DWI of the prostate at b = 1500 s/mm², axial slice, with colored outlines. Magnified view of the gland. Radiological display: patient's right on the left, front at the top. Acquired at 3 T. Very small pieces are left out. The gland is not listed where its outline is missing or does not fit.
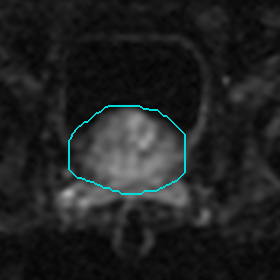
The cyan line outlines the prostate.